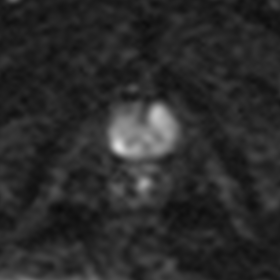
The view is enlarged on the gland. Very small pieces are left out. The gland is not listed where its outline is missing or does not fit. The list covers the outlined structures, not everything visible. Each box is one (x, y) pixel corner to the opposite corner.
- Prostate MRI, high b-value DWI (b = 1500).
- The prostate is at box (102, 98) to (186, 168).
- The lesion lies in the right side of the gland: box (105, 124) to (142, 157). It is hyperintense to the adjacent prostate tissue.